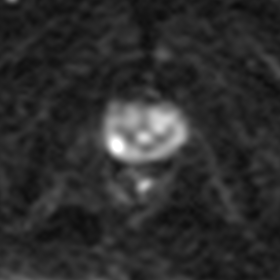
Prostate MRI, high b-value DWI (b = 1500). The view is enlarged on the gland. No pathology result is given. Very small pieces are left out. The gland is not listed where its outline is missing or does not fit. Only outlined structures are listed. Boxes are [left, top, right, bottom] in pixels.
Prostate: box [98, 94, 190, 168]. The lesion (right side of the gland): box [105, 120, 135, 161]. Relative to the tissue around it, it is hyperintense.